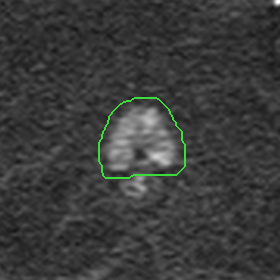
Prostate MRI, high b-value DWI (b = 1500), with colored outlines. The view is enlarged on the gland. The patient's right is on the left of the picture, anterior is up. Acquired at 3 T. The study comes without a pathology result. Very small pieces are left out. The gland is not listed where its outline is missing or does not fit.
The green line outlines the prostate.